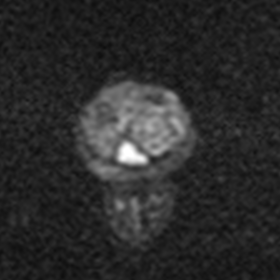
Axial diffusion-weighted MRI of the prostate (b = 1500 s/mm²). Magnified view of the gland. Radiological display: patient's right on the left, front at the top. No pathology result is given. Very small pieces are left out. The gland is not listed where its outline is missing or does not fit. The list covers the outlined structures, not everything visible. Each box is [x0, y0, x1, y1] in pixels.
{"prostate gland": "box [69, 77, 204, 189]", "lesion": "anterior gland on both sides of the midline; box [79, 84, 194, 142]; about 40% of the gland's cross-section; hyperintense to the adjacent tissue"}